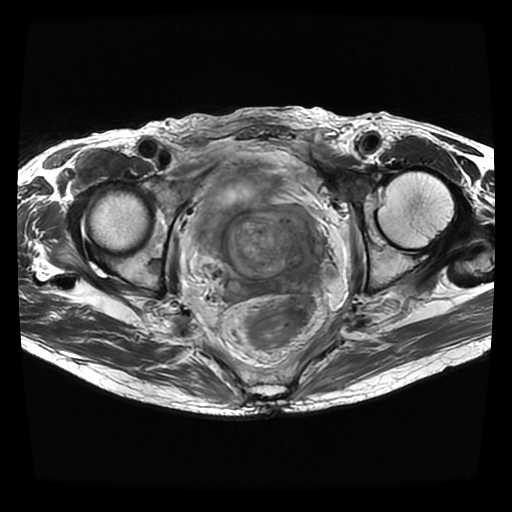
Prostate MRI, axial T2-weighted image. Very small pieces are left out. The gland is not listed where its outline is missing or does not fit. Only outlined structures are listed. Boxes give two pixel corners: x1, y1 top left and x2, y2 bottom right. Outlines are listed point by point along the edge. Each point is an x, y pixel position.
Findings: Prostate: box x1=217 y1=204 x2=315 y2=277. Position of the periprostatic adipose tissue: outline 260,150 300,159 340,210 348,224 351,290 341,308 331,312 322,276 326,236 301,206 251,196 230,200 213,211 193,248 196,268 221,300 218,322 203,330 184,307 176,276 175,237 186,210 210,177. It is outlined anterior to and on both sides of the prostate. Fat-to-gland area ratio on this slice: about 2.0. This slice has no outlined lesion.